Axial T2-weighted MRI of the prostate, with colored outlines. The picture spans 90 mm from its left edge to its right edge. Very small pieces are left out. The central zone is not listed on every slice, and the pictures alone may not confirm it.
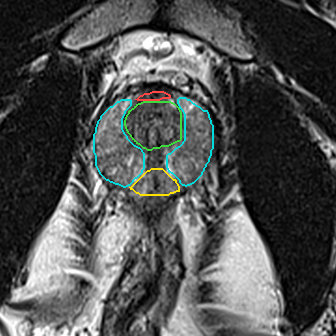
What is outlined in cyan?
The peripheral zone (PZ).
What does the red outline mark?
The anterior fibromuscular stroma.
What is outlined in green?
The transition zone (TZ).
On this slice the prostate is 33 mm wide and 28 mm front to back. The peripheral zone is hyperintense to the transition zone.